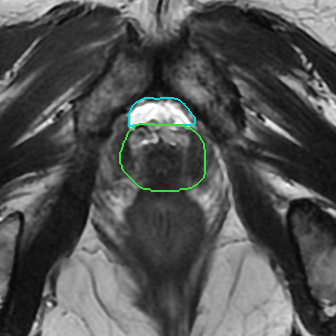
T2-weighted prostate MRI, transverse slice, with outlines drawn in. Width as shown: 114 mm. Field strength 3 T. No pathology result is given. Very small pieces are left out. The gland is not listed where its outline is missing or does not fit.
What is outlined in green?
The prostate gland.
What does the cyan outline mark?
The periprostatic fat.
Level: apex. The gland measures 28 mm transverse by 22 mm anteroposterior on this slice.